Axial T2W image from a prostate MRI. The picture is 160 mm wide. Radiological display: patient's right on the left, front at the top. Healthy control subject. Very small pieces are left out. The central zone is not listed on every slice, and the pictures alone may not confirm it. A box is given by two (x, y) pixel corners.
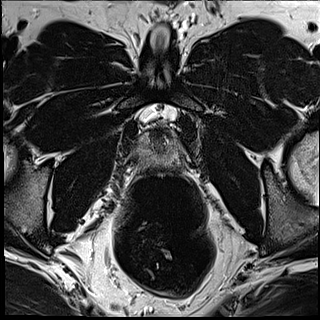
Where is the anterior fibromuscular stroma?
Box (151, 129)-(166, 133).
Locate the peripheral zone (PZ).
Box (138, 131)-(182, 168).